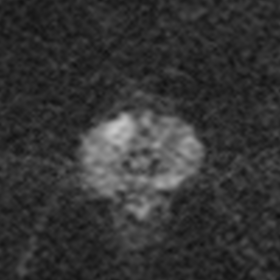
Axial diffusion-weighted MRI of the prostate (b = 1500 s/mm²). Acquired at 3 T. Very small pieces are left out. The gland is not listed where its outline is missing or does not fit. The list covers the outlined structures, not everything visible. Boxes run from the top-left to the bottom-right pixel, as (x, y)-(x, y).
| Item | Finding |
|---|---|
| Prostate gland | box (80, 112)-(209, 196) |
| Lesion | right anterior gland; box (88, 117)-(139, 159); hyperintense to the adjacent tissue |